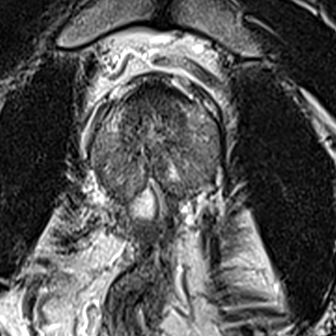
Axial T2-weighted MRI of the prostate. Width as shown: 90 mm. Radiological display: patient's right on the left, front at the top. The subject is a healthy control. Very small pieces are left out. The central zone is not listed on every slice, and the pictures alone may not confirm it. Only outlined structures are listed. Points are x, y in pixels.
Findings: Peripheral zone (PZ): right part (122, 174); left part (197, 165). Transition zone: (155, 133). Position of the anterior fibromuscular stroma (AFMS): (160, 90). On this slice the prostate is 33 mm wide and 35 mm front to back. About 30% of the gland's area here is transition zone.